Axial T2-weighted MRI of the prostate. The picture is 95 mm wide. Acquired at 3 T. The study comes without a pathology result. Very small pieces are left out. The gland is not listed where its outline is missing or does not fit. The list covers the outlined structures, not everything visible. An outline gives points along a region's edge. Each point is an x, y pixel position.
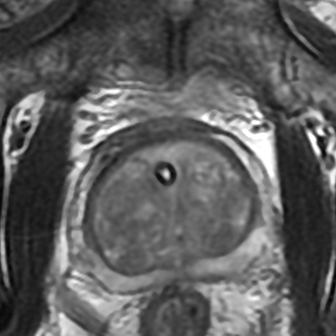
- Level: mid-gland.
- Position of the prostate gland: outline (180, 120) (219, 127) (255, 153) (280, 198) (282, 246) (236, 285) (180, 281) (112, 294) (72, 261) (69, 199) (103, 139).
- Position of the central gland: outline (173, 135) (208, 138) (239, 157) (257, 191) (258, 226) (229, 260) (118, 276) (90, 240) (92, 181) (131, 147).
- The periprostatic fat is at outline (211, 78) (241, 80) (276, 122) (286, 180) (283, 201) (243, 144) (218, 128) (190, 121) (157, 124) (105, 140) (90, 155) (73, 197) (63, 197) (63, 127) (80, 95) (117, 86) (178, 90). It is outlined anterior to and on both sides of the prostate. Anterior midline fat thickness: 9 mm. Fat-to-gland area ratio on this slice: about 0.4.
- No lesion is outlined on this slice.
- On this slice the prostate is 60 mm wide and 48 mm front to back.
- The central gland makes up about 65% of the gland's cross-section.